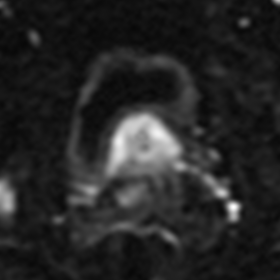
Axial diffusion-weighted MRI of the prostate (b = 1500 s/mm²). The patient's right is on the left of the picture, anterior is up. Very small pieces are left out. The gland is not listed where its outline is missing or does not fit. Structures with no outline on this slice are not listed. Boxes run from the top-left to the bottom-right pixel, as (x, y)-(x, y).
- The prostate gland is at box (95, 108)-(185, 184).
- The lesion lies in the gland on both sides of the midline: box (112, 114)-(178, 171). It takes up about 45% of the gland's cross-section. Relative to the tissue around it, it is markedly hyperintense.